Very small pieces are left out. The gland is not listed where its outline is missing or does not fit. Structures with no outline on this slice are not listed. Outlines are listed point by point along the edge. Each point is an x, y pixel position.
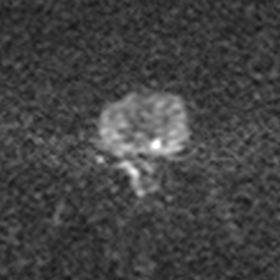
DWI of the prostate at b = 1500 s/mm², axial slice. Position of the prostate gland: outline 127,89 181,89 189,96 193,112 190,144 177,160 122,168 94,150 86,137 89,109 98,100. This slice has no outlined lesion.